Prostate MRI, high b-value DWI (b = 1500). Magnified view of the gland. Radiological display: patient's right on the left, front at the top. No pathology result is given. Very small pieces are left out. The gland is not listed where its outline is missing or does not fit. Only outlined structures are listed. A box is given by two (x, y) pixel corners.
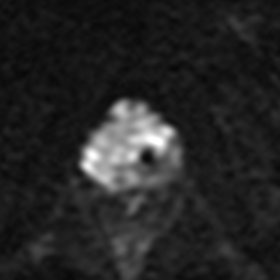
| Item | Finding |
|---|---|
| Prostate gland | box (77, 94)-(190, 194) |
| Lesion | right side of the gland, crossing the midline; box (87, 105)-(169, 183); about 50% of the gland's cross-section; markedly hyperintense to the adjacent tissue |